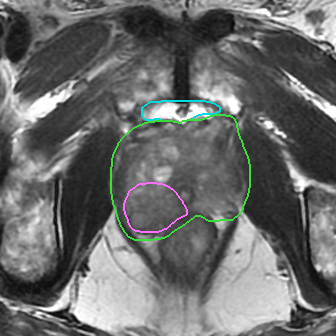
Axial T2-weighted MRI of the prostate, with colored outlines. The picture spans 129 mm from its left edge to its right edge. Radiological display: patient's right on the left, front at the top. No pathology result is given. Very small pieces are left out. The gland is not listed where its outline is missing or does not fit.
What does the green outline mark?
The prostate gland.
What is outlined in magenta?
A lesion in the right posterior gland.
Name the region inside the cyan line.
The periprostatic fat.